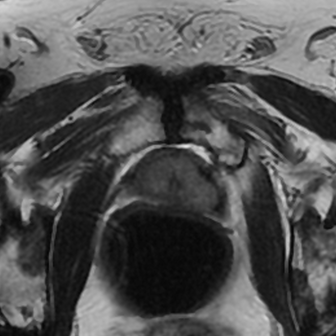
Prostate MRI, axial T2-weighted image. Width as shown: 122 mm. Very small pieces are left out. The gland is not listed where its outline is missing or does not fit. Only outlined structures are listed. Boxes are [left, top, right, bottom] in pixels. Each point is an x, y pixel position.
Findings: Prostate gland: box [127, 149, 232, 222]. Position of the periprostatic adipose tissue: (108, 188). It is outlined anterior to and on both sides of the prostate, more on the right. Anterior midline fat thickness: 4 mm. Fat-to-gland area ratio on this slice: about 0.4. The lesion (left side of the gland): box [176, 169, 221, 213]. It measures 19 x 14 mm. It occupies about 30% of the gland on this slice. On this slice the prostate is 38 mm wide and 27 mm front to back.